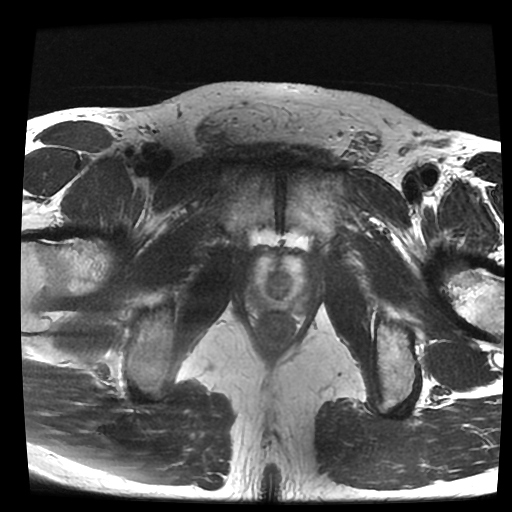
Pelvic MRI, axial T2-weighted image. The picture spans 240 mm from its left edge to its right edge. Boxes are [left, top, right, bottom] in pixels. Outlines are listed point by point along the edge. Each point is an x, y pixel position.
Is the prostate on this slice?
Yes.
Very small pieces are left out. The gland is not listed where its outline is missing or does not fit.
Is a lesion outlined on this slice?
Yes, one.
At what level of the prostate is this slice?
Mid-gland.
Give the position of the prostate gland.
(281, 282).
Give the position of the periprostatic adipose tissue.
(299, 238).
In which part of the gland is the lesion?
In the right posterior peripheral zone.
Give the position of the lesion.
(263, 297).
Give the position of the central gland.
(280, 283).